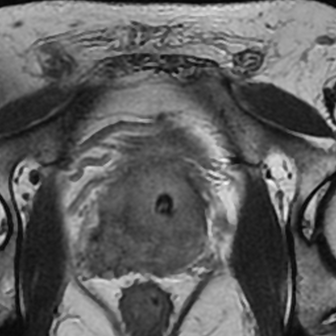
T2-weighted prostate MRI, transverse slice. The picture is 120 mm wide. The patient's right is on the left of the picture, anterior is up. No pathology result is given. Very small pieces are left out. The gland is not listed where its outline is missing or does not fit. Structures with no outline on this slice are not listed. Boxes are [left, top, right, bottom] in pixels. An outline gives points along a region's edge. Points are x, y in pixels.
Findings: Position of the prostate gland: box [70, 141, 218, 286]. Position of the periprostatic fat: outline 145,68 177,70 195,82 226,123 250,172 250,201 229,261 219,251 213,176 181,145 162,137 116,150 89,183 68,237 61,232 59,170 79,118 109,82. It lies anterior to and on both sides of the gland. Anterior midline fat thickness: 25 mm. The lesion lies in the prostate region, mostly right of the midline: box [82, 176, 184, 280]. Size on this slice: 40 x 33 mm. It takes up about 35% of the gland's cross-section. On this slice the prostate is 52 mm wide and 52 mm front to back.